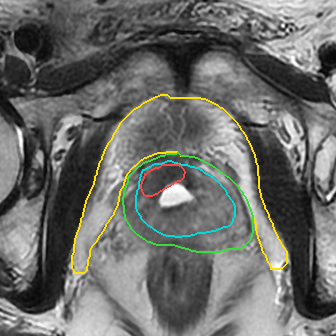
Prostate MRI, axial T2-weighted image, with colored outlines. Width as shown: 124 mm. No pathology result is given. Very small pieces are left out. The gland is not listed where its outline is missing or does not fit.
Outlined in cyan: the central gland. Outlined in yellow: the periprostatic adipose tissue. Outlined in green: the prostate. The red line outlines a lesion in the right anterior central gland.
This slice is at the mid-gland. Relative to the tissue around it, the lesion is hypointense.